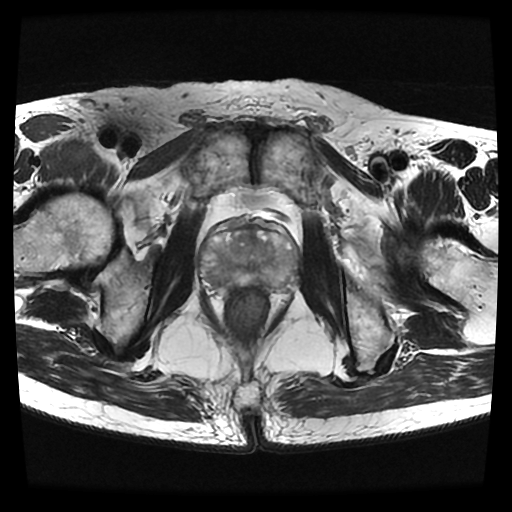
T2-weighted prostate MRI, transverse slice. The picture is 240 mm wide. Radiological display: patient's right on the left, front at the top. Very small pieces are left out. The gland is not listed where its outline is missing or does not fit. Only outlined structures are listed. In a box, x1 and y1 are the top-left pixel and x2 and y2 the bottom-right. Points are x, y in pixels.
{"level": "mid-gland", "prostate gland": "box x1=198 y1=215 x2=301 y2=296", "central gland": "(256, 250)", "periprostatic adipose tissue": "(267, 202); anterior to and on both sides of the gland; 14 mm thick in the anterior midline; 0.5 times the gland's area", "lesion": "anterior central gland on both sides of the midline, in 2 parts on this slice; (242, 248); (268, 248)", "gland size": "48 x 38 mm (transverse x anteroposterior)", "central gland share": "about 30% of the gland's area"}